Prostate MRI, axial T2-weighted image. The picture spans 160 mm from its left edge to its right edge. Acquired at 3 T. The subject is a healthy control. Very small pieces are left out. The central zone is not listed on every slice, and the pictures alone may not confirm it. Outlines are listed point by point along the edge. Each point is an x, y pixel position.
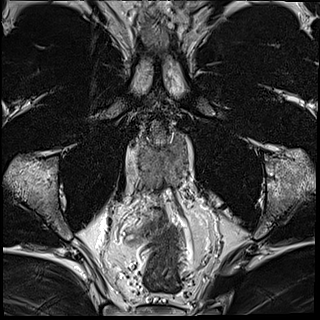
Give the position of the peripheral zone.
Outline (180, 137) (189, 149) (189, 177) (180, 187) (164, 182) (152, 189) (138, 173) (143, 145) (163, 150).